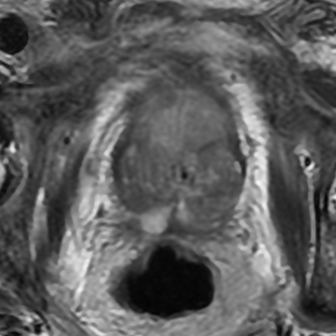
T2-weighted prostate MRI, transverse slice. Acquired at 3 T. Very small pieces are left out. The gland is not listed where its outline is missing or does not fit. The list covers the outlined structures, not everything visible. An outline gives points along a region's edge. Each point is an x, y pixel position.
Position of the prostate: outline 155,82 200,86 250,134 253,156 223,234 150,238 120,209 111,152 129,102. The periprostatic adipose tissue is at outline 139,53 215,59 239,75 254,93 263,111 268,135 264,199 285,276 277,276 262,265 236,236 239,199 257,163 254,134 222,89 191,80 149,77 128,98 118,115 106,157 109,218 124,237 98,251 88,251 81,243 72,218 72,198 87,126 106,76 122,61. It lies anterior to and on both sides of the gland. Lesion 1 lies in the left side of the gland: outline 231,133 239,146 239,163 221,218 208,226 180,225 176,221 179,196 189,187 208,145. Lesion 2 lies in the right posterior gland: outline 136,178 146,180 156,197 156,206 145,212 128,211 123,201 123,186. Relative to the tissue around it, it is mildly hypointense.